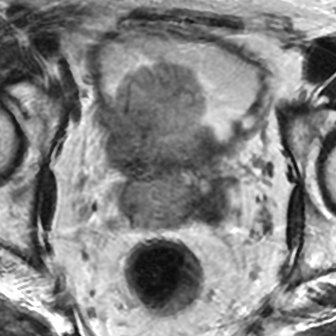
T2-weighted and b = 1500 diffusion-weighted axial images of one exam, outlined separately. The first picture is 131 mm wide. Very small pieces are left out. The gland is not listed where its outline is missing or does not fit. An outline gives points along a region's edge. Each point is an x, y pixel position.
T2: lesion at outline 120,124 149,130 160,160 171,167 210,163 223,171 236,203 234,222 181,233 132,229 121,213 125,184 107,160 109,136.
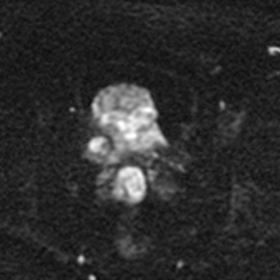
DWI: lesion at outline 98,90 110,93 111,106 119,111 133,111 142,104 158,104 162,108 160,123 170,135 170,148 161,152 179,159 186,166 183,174 171,176 152,187 152,203 147,211 139,215 131,217 114,213 104,208 95,195 95,183 102,174 85,158 85,140 88,135 97,131 97,127 90,117 90,98.
The lesion outlined on T2 is in the prostate region, across the midline and measures 58 x 37 mm. The lesion outlined on DWI is in the prostate region, across the midline.